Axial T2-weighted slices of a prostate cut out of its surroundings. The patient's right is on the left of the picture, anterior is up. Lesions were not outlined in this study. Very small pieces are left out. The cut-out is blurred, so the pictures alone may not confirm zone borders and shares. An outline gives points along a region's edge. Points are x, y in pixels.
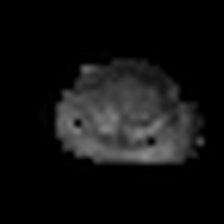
Picture 1. The central gland is at outline (117, 59) (146, 60) (178, 85) (179, 123) (171, 138) (133, 145) (83, 133) (75, 118) (75, 80) (83, 66).
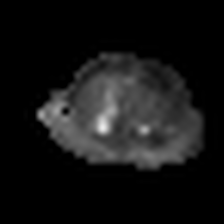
Picture 2. The central gland is at outline (104, 52) (159, 59) (186, 80) (192, 112) (180, 138) (127, 152) (76, 128) (61, 92).
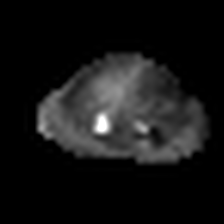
Picture 3. Central gland: outline (110, 52) (138, 52) (179, 78) (186, 124) (171, 139) (121, 146) (74, 125) (61, 86).
Summary: The central gland accounts for about 65% of the outlined gland volume. The peripheral zone accounts for about 35% of the outlined gland volume.